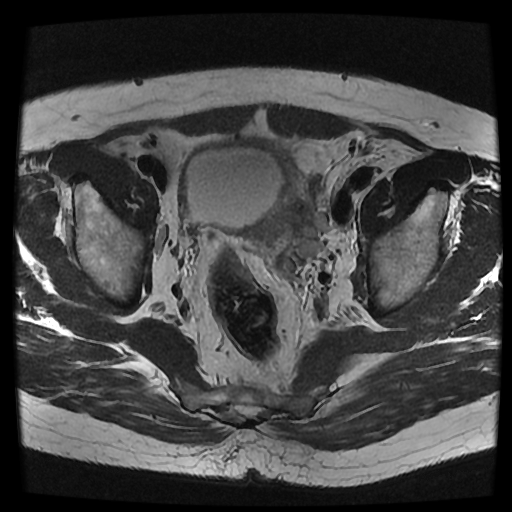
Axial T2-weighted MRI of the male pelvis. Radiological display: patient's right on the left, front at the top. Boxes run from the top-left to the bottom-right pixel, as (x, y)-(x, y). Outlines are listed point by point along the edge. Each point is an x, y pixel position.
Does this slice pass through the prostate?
No. The slice lies above the base of the gland.